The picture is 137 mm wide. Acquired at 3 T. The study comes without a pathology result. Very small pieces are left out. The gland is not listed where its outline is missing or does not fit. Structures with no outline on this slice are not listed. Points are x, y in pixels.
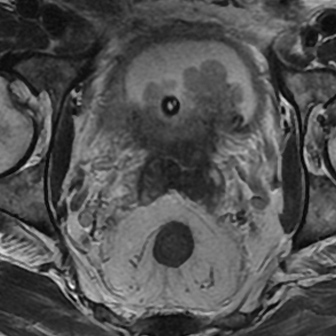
{"study": "Axial T2W image from a prostate MRI", "lesion": "prostate region, mostly left of the midline, in 2 parts on this slice; (216, 95); (194, 185)"}